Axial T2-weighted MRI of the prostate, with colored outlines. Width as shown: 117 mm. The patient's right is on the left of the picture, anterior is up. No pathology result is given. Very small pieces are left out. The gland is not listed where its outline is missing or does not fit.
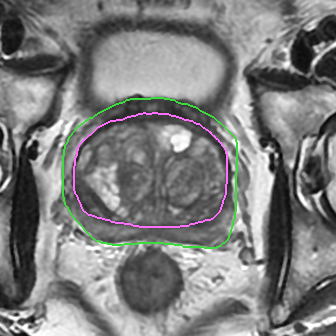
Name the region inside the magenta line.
The central gland.
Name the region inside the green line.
The prostate.